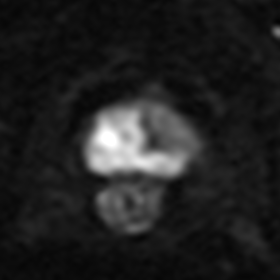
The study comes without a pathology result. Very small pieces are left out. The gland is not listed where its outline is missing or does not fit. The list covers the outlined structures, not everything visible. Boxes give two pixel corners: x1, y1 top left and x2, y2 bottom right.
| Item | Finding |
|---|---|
| Study | Axial diffusion-weighted MRI of the prostate (b = 1500 s/mm²) |
| Prostate | box x1=66 y1=87 x2=205 y2=188 |
| Lesion | gland on both sides of the midline; box x1=85 y1=106 x2=186 y2=176; about 45% of the gland's cross-section; markedly hyperintense to the adjacent tissue |